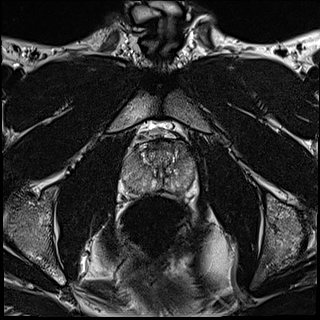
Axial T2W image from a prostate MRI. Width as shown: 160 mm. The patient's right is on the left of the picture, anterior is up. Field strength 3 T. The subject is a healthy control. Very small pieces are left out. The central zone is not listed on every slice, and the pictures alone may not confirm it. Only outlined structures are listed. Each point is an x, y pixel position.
- Peripheral zone: right part (138, 177); left part (181, 178).
- Position of the transition zone: (157, 156).
- The anterior fibromuscular stroma is at (158, 142).
- On this slice the prostate is 35 mm wide and 27 mm front to back.